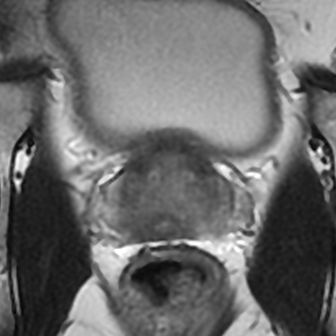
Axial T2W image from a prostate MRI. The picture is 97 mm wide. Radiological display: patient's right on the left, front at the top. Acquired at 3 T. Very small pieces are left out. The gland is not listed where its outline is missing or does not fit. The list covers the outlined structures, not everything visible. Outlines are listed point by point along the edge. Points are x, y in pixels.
{"prostate": "outline 166,126 227,149 253,186 254,225 226,242 97,245 84,220 95,170 111,145", "central gland": "outline 159,133 187,133 211,149 220,208 198,237 131,240 119,217 126,145", "lesion": "none outlined"}